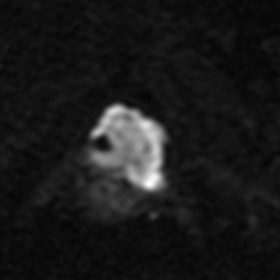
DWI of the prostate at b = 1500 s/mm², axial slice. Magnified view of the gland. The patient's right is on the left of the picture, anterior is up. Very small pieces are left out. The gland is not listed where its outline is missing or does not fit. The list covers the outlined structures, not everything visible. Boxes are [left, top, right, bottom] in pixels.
Findings: Position of the prostate gland: box [72, 99, 180, 204]. The lesion is in the gland on both sides of the midline, at box [78, 105, 171, 195]. It takes up about 70% of the gland's cross-section.